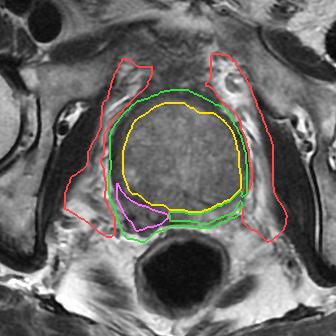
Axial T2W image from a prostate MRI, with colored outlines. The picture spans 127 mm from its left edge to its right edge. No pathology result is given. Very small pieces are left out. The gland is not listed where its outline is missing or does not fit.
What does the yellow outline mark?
The central gland.
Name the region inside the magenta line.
A lesion in the right posterior peripheral zone.
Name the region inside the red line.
The periprostatic adipose tissue.
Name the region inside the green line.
The prostate gland.
The slice passes through the prostate at the mid-gland. Relative to the tissue around it, the lesion is mildly hypointense.